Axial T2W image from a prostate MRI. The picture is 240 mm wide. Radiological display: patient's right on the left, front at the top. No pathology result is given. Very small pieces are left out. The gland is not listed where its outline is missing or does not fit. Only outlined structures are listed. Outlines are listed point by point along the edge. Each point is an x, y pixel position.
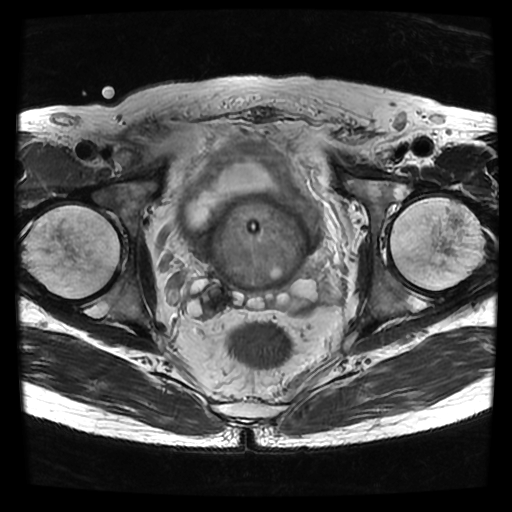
- The prostate gland appears in 2 pieces: outline 217,292 225,292 233,298 232,308 222,313 206,312 204,309 205,299; outline 253,198 274,199 293,211 312,235 312,254 294,282 245,294 230,289 210,271 207,242 226,203.
- Central gland: outline 251,201 272,202 286,211 307,236 302,264 288,279 269,288 229,279 212,258 212,234 223,213 233,204.
- The lesion lies in the right posterior gland: outline 217,292 225,292 233,298 232,308 222,313 206,312 204,309 205,299. Size on this slice: 14 x 10 mm.
- The gland measures 50 mm transverse by 53 mm anteroposterior on this slice.